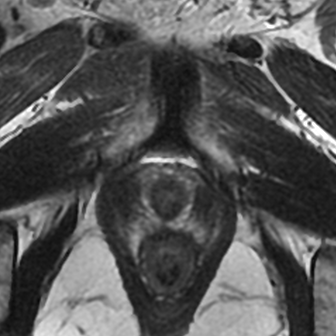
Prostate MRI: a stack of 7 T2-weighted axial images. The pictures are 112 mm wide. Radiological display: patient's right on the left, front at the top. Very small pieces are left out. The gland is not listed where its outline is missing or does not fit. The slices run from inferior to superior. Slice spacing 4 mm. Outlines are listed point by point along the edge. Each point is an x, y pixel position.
Picture 1, apex. Position of the prostate: outline (148, 159) (188, 161) (207, 173) (217, 193) (211, 235) (153, 241) (127, 232) (116, 193).
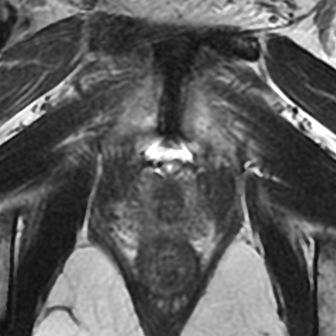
Picture 2, apex. Periprostatic fat: outline (149, 133) (189, 137) (194, 144) (194, 157) (183, 160) (165, 158) (164, 154) (141, 154) (137, 151) (137, 144). Lesion 1 lies in the right posterior gland: outline (134, 198) (145, 203) (158, 221) (158, 230) (151, 237) (131, 230) (121, 214) (123, 202). Lesion 2 is in the left posterior gland, at outline (199, 206) (212, 214) (212, 227) (190, 237) (184, 232) (184, 221).
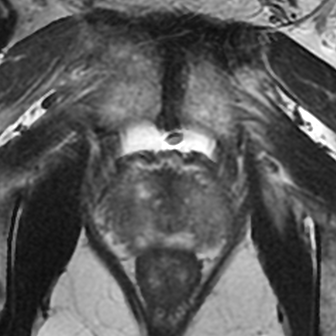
Picture 3, mid-gland. Position of the periprostatic fat: outline (138, 119) (155, 120) (165, 131) (187, 127) (209, 131) (221, 138) (221, 150) (217, 154) (194, 150) (122, 152) (121, 136) (125, 128). Lesion 1 is in the right side of the gland, at outline (119, 185) (141, 189) (145, 229) (138, 239) (124, 239) (106, 220) (106, 195). Lesion 2 lies in the left posterior gland: outline (198, 185) (225, 193) (235, 209) (231, 234) (212, 246) (197, 244) (186, 221) (190, 195).
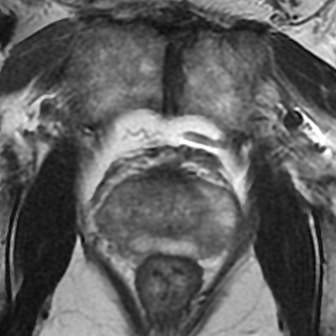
Picture 4, mid-gland. Position of the periprostatic fat: outline (142, 107) (159, 109) (164, 117) (203, 113) (239, 134) (251, 154) (248, 200) (238, 193) (227, 162) (212, 147) (192, 140) (163, 140) (104, 165) (79, 202) (78, 182) (93, 144) (108, 127). Lesion 1 is in the right side of the gland, at outline (130, 175) (155, 178) (155, 192) (135, 219) (138, 237) (125, 250) (115, 250) (101, 236) (94, 213) (104, 194). Lesion 2 lies in the left posterior gland: outline (207, 215) (235, 227) (234, 239) (217, 252) (202, 252) (195, 245) (196, 226).
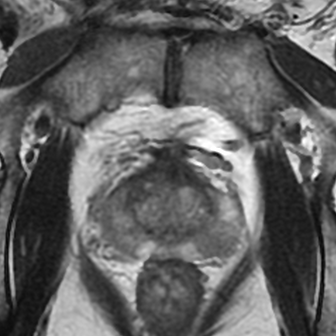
Picture 5, mid-gland. Periprostatic fat: outline (137, 93) (153, 93) (168, 109) (217, 107) (242, 123) (264, 191) (258, 237) (240, 195) (209, 160) (164, 145) (140, 150) (113, 170) (96, 189) (81, 232) (72, 230) (68, 178) (76, 147) (101, 114). Lesion 1 (right side of the gland): outline (133, 175) (145, 180) (136, 209) (152, 226) (155, 239) (134, 256) (120, 256) (100, 230) (98, 212) (110, 189). Lesion 2 (left posterior gland): outline (219, 213) (243, 223) (241, 240) (227, 256) (200, 256) (193, 232).
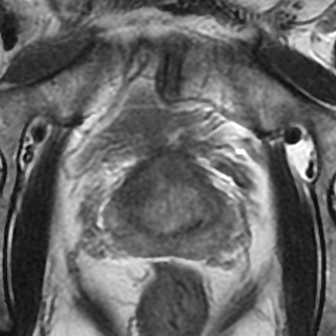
Picture 6, base. The periprostatic fat lies on both sides: on the right at outline (115, 80) (122, 80) (124, 90) (108, 133) (114, 167) (94, 200) (62, 283) (57, 258) (61, 140) (77, 110); on the left at outline (217, 114) (237, 116) (255, 126) (269, 143) (278, 168) (280, 223) (271, 264) (258, 279) (249, 276) (238, 190) (223, 167) (194, 139) (197, 126).
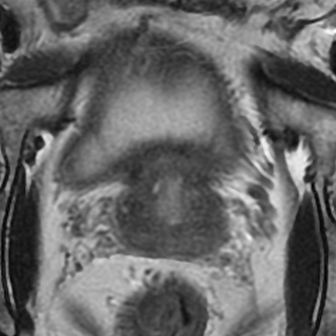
Picture 7, base. Prostate: outline (165, 153) (202, 163) (231, 197) (234, 237) (216, 259) (144, 262) (125, 253) (110, 232) (110, 211) (130, 176).
Summary: Prostate: 53 mm transverse, 39 mm anteroposterior, 28 mm craniocaudal; outlined volume about 35 mL. Lesion 1 is in the right side of the gland, apex to mid-gland, on pictures 2 to 5, about 3.7 mL. Lesion 2 is in the left posterior gland, apex to mid-gland, on pictures 2 to 5, largest on picture 3 (20 x 16 mm), about 2.4 mL. Outlined periprostatic fat: about 15 mL, or 0.4 times the gland's volume.